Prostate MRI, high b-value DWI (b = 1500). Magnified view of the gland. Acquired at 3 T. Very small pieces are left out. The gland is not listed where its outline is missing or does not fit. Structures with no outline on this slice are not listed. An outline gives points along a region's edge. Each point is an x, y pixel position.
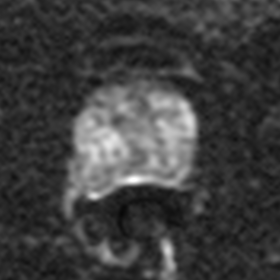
The prostate is at outline (118, 71) (156, 71) (199, 91) (205, 100) (205, 188) (201, 192) (122, 195) (89, 208) (69, 207) (65, 161) (69, 123) (91, 91) (91, 79). Lesion 1 is in the left anterior gland, at outline (172, 96) (191, 103) (196, 111) (196, 136) (179, 147) (168, 144) (167, 130) (155, 118) (158, 104). It is hyperintense to the adjacent prostate tissue. Lesion 2 lies in the right side of the gland: outline (98, 119) (122, 122) (123, 154) (118, 163) (101, 163) (88, 156) (88, 132). It is hyperintense to the adjacent prostate tissue.